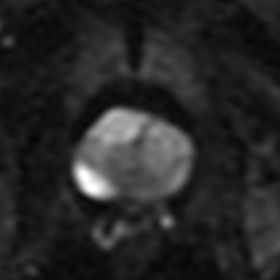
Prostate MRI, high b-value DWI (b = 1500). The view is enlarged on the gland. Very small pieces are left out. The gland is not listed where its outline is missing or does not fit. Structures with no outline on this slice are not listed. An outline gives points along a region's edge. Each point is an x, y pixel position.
{"prostate": "outline 101,105 132,105 179,125 193,139 194,179 182,199 155,207 116,207 66,191 66,148", "lesion 1": "right anterior gland, crossing the midline; outline 105,113 136,113 144,117 149,123 148,142 132,154 105,154 97,150 92,144 92,126; hyperintense to the adjacent tissue", "lesion 2": "right posterior gland; outline 83,158 94,158 122,178 121,199 97,200 74,188 73,165; markedly hyperintense to the adjacent tissue"}